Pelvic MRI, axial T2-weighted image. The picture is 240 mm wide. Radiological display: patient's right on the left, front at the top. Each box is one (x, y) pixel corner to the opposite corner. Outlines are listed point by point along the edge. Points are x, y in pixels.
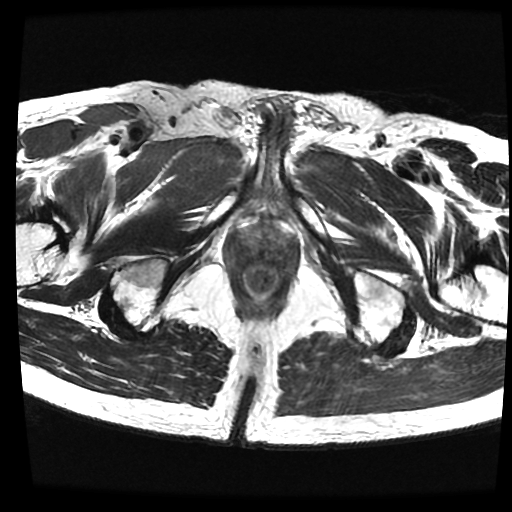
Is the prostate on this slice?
The prostate is not on this slice. The slice is inferior to the prostate apex.